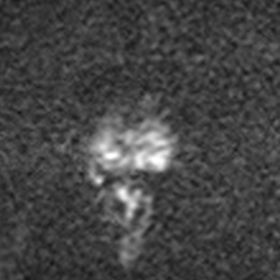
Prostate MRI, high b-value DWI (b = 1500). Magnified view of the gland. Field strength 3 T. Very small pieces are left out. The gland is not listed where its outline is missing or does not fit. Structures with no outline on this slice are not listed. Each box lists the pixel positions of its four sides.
The prostate is at box left=87, top=111, right=184, bottom=180. The lesion (gland on both sides of the midline): box left=102, top=129, right=171, bottom=172. It takes up about 40% of the gland's cross-section. It is hyperintense to the adjacent prostate tissue.